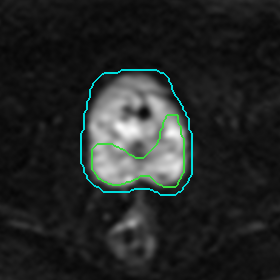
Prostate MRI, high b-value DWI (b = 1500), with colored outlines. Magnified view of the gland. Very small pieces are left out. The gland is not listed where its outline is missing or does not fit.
Outlines: Outlined in cyan: the prostate. Green: a lesion in the posterior gland on both sides of the midline.